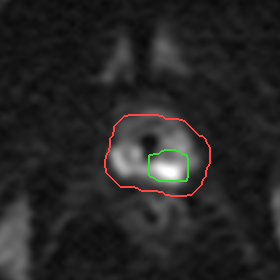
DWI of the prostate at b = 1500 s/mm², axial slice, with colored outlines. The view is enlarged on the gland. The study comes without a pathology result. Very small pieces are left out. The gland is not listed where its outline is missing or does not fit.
The red line outlines the prostate. The green line outlines a lesion in the left side of the gland, crossing the midline.
The lesion is markedly hyperintense to the adjacent prostate tissue.